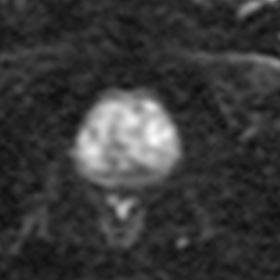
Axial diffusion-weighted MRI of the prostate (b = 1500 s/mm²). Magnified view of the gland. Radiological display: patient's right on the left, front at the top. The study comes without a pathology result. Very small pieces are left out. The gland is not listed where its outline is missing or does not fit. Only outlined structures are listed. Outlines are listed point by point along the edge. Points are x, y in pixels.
{"prostate gland": "outline 114,81 158,85 192,126 178,170 154,194 88,194 72,177 72,112 87,93", "lesion": "none outlined"}